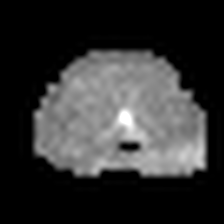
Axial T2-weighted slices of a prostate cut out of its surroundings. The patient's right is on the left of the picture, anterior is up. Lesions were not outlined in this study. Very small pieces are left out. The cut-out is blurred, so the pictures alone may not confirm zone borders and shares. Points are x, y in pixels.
Picture 1. Central gland: (107, 96).
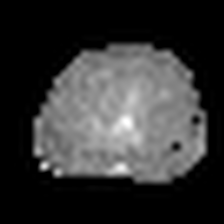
Picture 2. The central gland is at (129, 100).
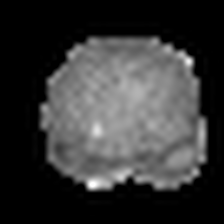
Picture 3. Central gland: (121, 99).
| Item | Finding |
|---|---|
| Gland | largest cross-section on picture 3 |
| Central gland | about 70% of the outlined gland |